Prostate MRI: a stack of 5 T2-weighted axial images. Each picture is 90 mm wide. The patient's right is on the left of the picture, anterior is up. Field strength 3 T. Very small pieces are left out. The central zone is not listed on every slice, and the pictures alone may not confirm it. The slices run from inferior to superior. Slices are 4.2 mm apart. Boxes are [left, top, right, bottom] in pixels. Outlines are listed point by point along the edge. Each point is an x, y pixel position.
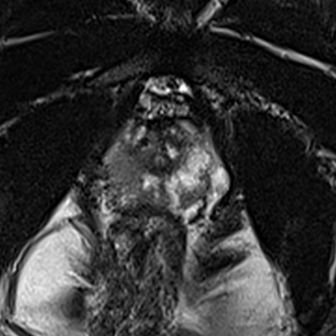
Picture 1. The peripheral zone is at outline 185,125 197,127 214,150 207,188 192,201 179,203 168,187 150,185 139,190 128,203 114,203 104,186 104,166 110,147 119,136 130,127 139,127 137,153 141,163 154,175 177,175 184,172 193,159 193,137 182,130.
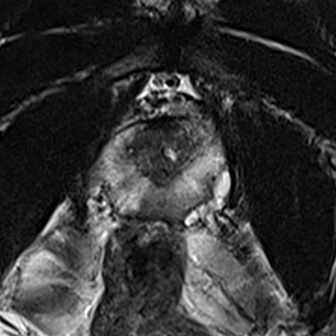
Picture 2. The peripheral zone is at outline 187,121 202,125 221,140 221,168 208,194 187,212 164,194 150,194 141,207 127,214 118,211 99,177 106,142 140,122 142,132 130,145 130,153 152,181 167,183 185,173 199,157 199,138.
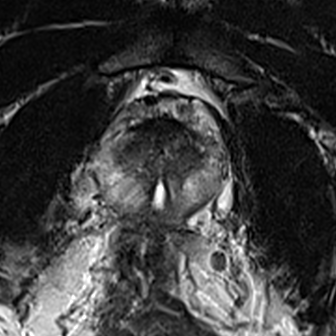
Picture 3. The peripheral zone lies on both sides: on the right at box [98, 135, 147, 215]; on the left at outline 194,136 204,138 216,148 221,162 221,183 195,211 179,211 171,185 201,170 205,162 203,149 194,142.
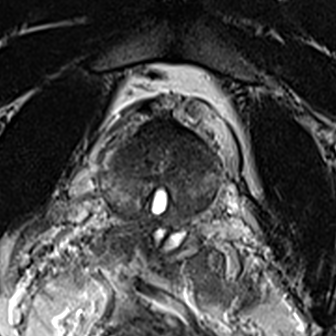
Picture 4. Position of the central zone (CZ): box [143, 168, 184, 187].
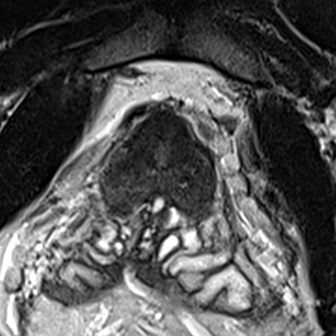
Picture 5. The central zone (CZ) is at box [123, 160, 199, 187].
Summary: Largest cross-section: about 33 x 26 mm (transverse x anteroposterior). The transition zone accounts for about 35% of the outlined gland volume. The peripheral zone accounts for about 55% of the outlined gland volume.